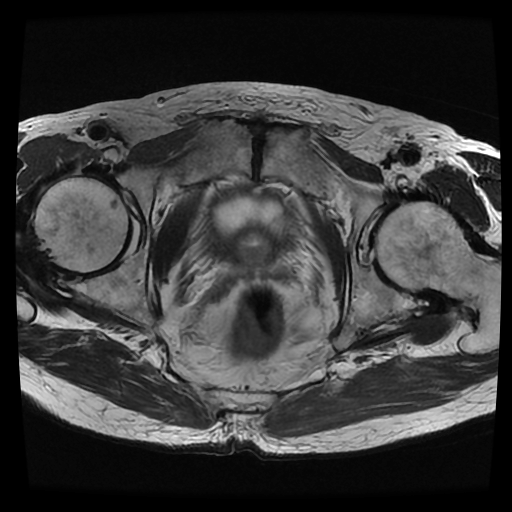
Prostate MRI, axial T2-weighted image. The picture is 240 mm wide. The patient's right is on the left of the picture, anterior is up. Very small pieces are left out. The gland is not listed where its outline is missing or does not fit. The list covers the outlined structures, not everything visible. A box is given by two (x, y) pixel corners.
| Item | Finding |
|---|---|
| Level | base |
| Prostate gland | box (231, 225)-(277, 267) |
| Lesion | none outlined |